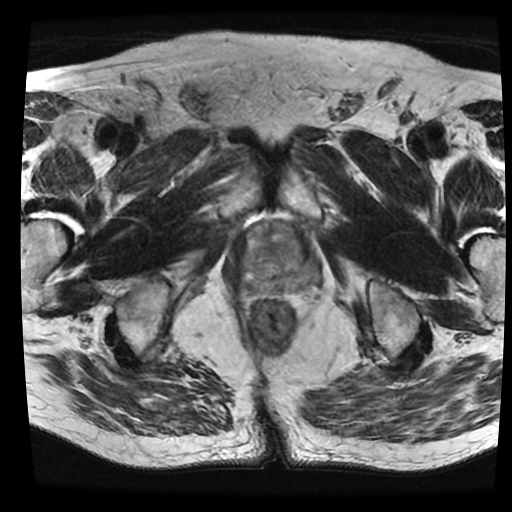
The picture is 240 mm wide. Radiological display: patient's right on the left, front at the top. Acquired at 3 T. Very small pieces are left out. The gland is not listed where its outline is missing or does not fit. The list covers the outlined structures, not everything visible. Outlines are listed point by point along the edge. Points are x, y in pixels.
Prostate MRI, axial T2-weighted image. Position of the prostate: outline 275,216 304,226 329,258 332,287 319,299 248,299 231,288 228,267 237,240 259,220. The periprostatic fat is at outline 268,202 272,205 295,211 298,214 298,221 279,217 264,218 255,221 245,228 238,228 238,224 255,207. It lies anterior to the gland. In the midline the fat in front of the gland is 6 mm thick. The lesion lies in the left posterior gland: outline 310,251 326,263 326,287 299,297 281,292 278,282 283,273. Size on this slice: 25 x 18 mm. On this slice the prostate is 48 mm wide and 39 mm front to back.